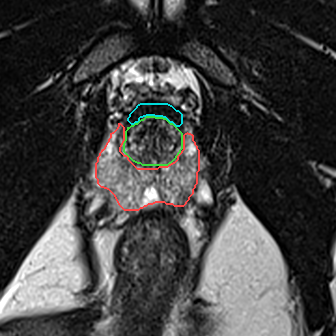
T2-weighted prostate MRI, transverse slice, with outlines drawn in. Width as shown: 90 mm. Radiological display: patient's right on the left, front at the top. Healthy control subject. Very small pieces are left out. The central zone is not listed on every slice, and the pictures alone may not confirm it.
Outlines: The cyan line outlines the anterior fibromuscular stroma (AFMS). The red line outlines the peripheral zone (PZ). Green: the transition zone (TZ).
The gland measures 28 mm transverse by 29 mm anteroposterior on this slice. The transition zone makes up about 30% of the gland's cross-section. The peripheral zone has higher T2 signal than the transition zone.